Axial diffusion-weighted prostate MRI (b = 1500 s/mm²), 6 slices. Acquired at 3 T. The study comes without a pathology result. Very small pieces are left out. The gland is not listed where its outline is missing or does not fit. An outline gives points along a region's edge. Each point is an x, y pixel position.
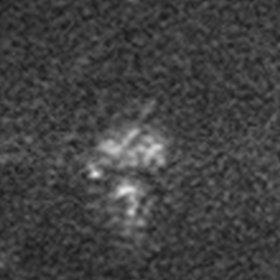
Picture 1. Position of the prostate: outline 133,111 153,122 173,142 176,164 165,177 95,180 87,172 92,135 110,119. The lesion lies in the gland on both sides of the midline: outline 129,129 139,129 161,140 163,164 157,167 112,165 100,157 100,140 103,137 114,137.
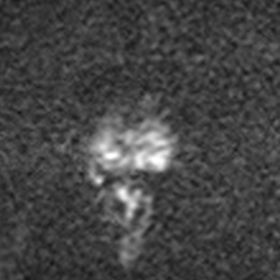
Picture 2. Position of the prostate: outline 119,111 146,111 175,124 184,141 181,161 172,170 147,180 108,180 90,172 87,153 100,122. The lesion lies in the gland on both sides of the midline: outline 144,129 157,129 168,137 172,161 165,167 152,172 125,172 101,163 106,147 135,142.
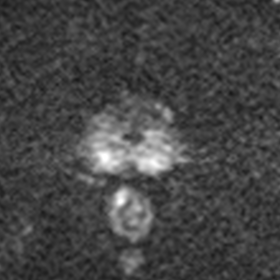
Picture 3. Position of the prostate: outline 125,88 143,88 168,99 186,125 189,154 172,180 95,185 77,177 77,129 82,119. The lesion (posterior gland on both sides of the midline): outline 95,124 111,124 115,135 128,142 138,142 151,132 170,132 176,140 176,164 158,172 127,167 114,175 103,175 92,159.
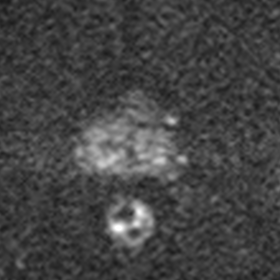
Picture 4. Prostate: outline 123,93 152,96 170,109 186,130 194,149 194,170 178,190 95,185 74,169 72,137 79,125 95,109.
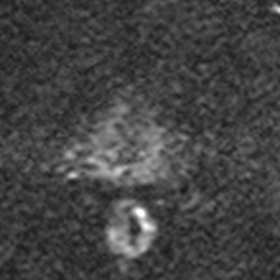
Picture 5. The prostate is at outline 118,101 173,114 191,127 206,147 206,169 201,180 183,190 136,198 95,195 79,187 67,170 67,152 84,125 98,111.
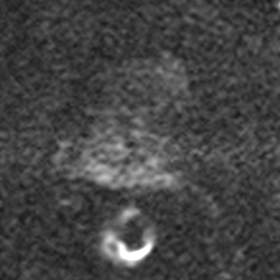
Picture 6. The prostate is at outline 106,111 150,119 178,132 189,150 184,174 167,185 138,193 107,193 85,185 74,174 74,148 92,120.
{"gland": "largest cross-section on picture 5", "lesion": "gland on both sides of the midline; pictures 1 to 3, largest on picture 3; markedly hyperintense to the adjacent tissue on picture 3"}